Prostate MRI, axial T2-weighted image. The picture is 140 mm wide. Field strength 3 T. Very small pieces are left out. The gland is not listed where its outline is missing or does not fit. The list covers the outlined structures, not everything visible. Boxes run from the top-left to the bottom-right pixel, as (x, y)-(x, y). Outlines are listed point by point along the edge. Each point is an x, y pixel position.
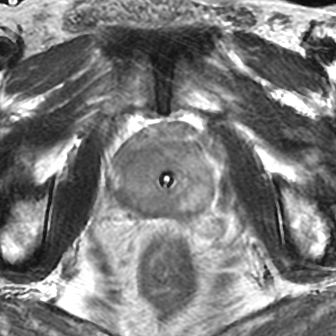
- Position of the prostate gland: box (103, 120)-(220, 220).
- Position of the central gland: box (123, 132)-(213, 211).
- Position of the periprostatic fat: outline (183, 104) (197, 105) (210, 114) (218, 131) (218, 145) (199, 125) (190, 119) (149, 122) (121, 141) (113, 149) (105, 164) (102, 167) (98, 166) (104, 131) (110, 121) (126, 106) (161, 110). It lies anterior to and on both sides of the gland, more on the right. Its area is about 0.2 times that of the gland on this slice.
- The lesion is in the right posterior peripheral zone, at box (111, 187)-(140, 211). Size on this slice: 14 x 9 mm. It is mildly hypointense to the adjacent prostate tissue.
- About 60% of the gland's area here is central gland.